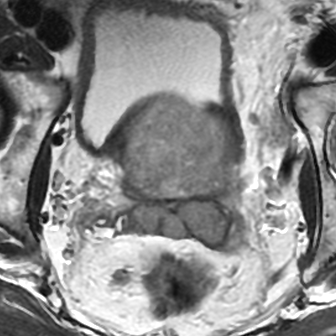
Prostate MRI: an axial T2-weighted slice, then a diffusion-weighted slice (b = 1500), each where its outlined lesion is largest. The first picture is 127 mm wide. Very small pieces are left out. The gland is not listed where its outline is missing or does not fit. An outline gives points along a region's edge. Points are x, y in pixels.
T2: lesion at outline 195,201 220,206 239,225 235,253 205,254 131,238 121,230 122,212 137,202 177,207.
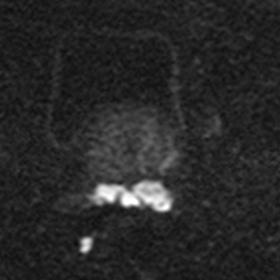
DWI: lesion at outline 121,172 132,172 135,176 155,174 173,180 180,188 180,207 175,217 170,221 149,221 134,217 87,215 72,208 72,191 83,178 91,174.
The lesion outlined on T2 is in the prostate region, across the midline and measures 46 x 20 mm. The lesion outlined on DWI is in the prostate region, across the midline. It is markedly hyperintense on DWI.